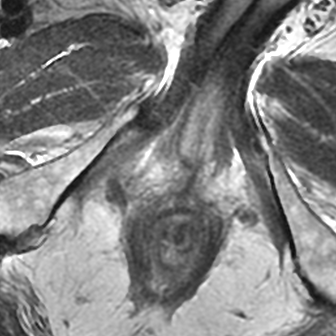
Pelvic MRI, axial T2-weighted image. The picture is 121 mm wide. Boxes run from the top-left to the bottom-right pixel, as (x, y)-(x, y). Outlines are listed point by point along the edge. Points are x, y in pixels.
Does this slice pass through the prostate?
This slice does not pass through the prostate. The slice is inferior to the prostate apex.